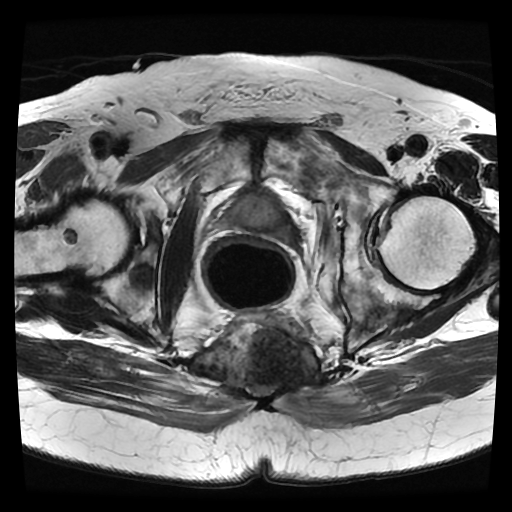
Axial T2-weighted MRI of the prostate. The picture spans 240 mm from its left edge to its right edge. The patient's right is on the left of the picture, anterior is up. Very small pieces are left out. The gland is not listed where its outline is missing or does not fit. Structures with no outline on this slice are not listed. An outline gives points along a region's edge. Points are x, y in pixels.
Findings: Prostate gland: outline 252,183 267,185 278,192 283,206 299,224 301,249 305,255 296,255 286,246 255,232 206,233 235,192. The central gland is at outline 248,192 259,193 275,204 278,223 274,228 261,230 236,223 231,210 236,200. The periprostatic fat appears in 2 pieces: outline 241,181 244,181 244,184 241,189 239,188 212,211 213,211 205,221 198,244 195,244 194,234 202,202 212,192; outline 272,175 293,185 302,197 320,209 319,236 310,268 301,250 302,235 298,223 283,207 278,193 264,184. It lies on both sides of the gland. Fat-to-gland area ratio on this slice: about 0.7. The lesion is in the left posterior gland, at outline 280,212 287,214 297,230 298,247 296,251 291,245 282,239 272,237 268,234 268,231 279,224. It measures 20 x 12 mm. Relative to the tissue around it, it is hypointense. The gland measures 46 mm transverse by 34 mm anteroposterior on this slice.